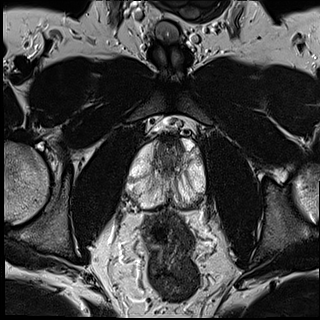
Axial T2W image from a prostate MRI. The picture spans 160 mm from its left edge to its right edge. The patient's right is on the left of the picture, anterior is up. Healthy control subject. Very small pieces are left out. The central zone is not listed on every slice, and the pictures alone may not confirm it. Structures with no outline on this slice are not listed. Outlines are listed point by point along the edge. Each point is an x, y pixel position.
{"peripheral zone (PZ)": "outline 182,138 191,139 200,152 205,168 203,193 188,207 180,207 170,194 153,209 138,206 127,195 129,171 135,157 146,144 156,140 151,154 155,167 162,176 173,176 184,162", "transition zone (TZ)": "outline 176,142 182,142 184,145 184,162 179,172 173,176 162,175 158,172 155,162 152,161 155,145", "anterior fibromuscular stroma": "outline 159,135 179,135 182,142 159,142 155,139", "transition zone share": "about 20% of the gland's area", "peripheral zone signal": "hyperintense to the transition zone"}